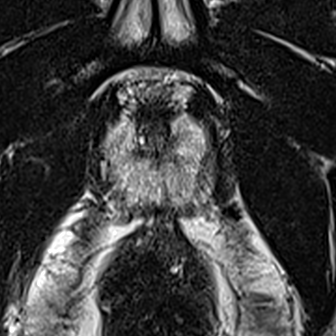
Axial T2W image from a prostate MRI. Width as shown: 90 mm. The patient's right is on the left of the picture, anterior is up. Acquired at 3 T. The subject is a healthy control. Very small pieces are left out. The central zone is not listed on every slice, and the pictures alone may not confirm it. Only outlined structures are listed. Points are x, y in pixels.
{"peripheral zone": "(184, 176)", "transition zone (TZ)": "(155, 139)", "anterior fibromuscular stroma": "(145, 112)", "gland size": "28 x 26 mm (transverse x anteroposterior)", "peripheral zone signal": "hyperintense to the transition zone"}